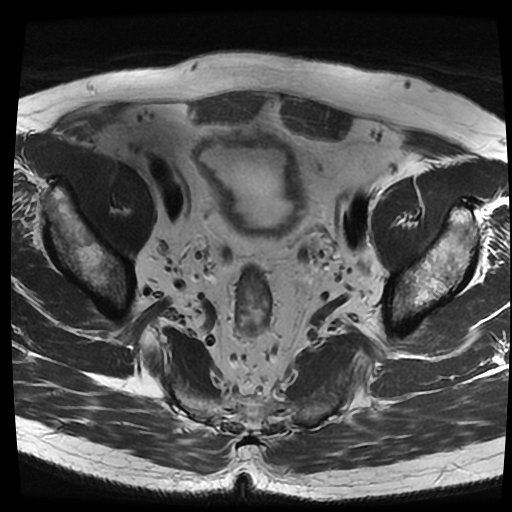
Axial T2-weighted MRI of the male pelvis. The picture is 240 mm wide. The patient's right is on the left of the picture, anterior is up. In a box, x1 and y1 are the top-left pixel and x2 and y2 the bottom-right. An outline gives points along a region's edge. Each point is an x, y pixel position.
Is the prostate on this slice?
No. The slice is superior to the prostate base.